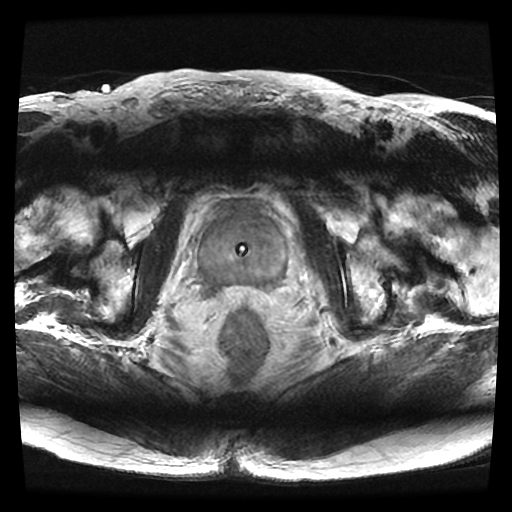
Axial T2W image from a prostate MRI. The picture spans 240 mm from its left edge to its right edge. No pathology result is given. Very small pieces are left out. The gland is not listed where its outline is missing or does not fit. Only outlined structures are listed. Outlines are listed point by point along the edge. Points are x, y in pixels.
This slice is at the mid-gland. The prostate gland is at outline (234, 198) (263, 198) (272, 206) (295, 244) (293, 265) (276, 293) (239, 290) (204, 305) (196, 298) (189, 274) (189, 249) (206, 220). The central gland appears in 2 pieces: outline (243, 209) (269, 216) (285, 239) (281, 272) (265, 287) (234, 284) (223, 269) (201, 263) (205, 237); outline (210, 268) (217, 268) (224, 274) (224, 277). Position of the periprostatic adipose tissue: outline (259, 179) (270, 180) (281, 187) (293, 199) (305, 218) (308, 244) (319, 272) (318, 298) (306, 299) (294, 285) (298, 250) (295, 239) (286, 227) (281, 208) (261, 195) (241, 193) (216, 203) (203, 215) (191, 232) (187, 244) (189, 289) (184, 298) (173, 306) (166, 306) (164, 297) (172, 254) (188, 197) (194, 190) (210, 184) (220, 182) (243, 184). It lies anterior to and on both sides of the gland. In the midline the fat in front of the gland is 5 mm thick. The lesion (right posterior peripheral zone): outline (208, 268) (217, 268) (224, 274) (224, 286) (214, 297) (203, 299) (200, 295) (200, 284) (202, 282) (198, 274) (201, 270). It measures 16 x 12 mm. Relative to the tissue around it, it is mildly hypointense. The gland measures 50 mm transverse by 50 mm anteroposterior on this slice. The central gland makes up about 55% of the gland's cross-section.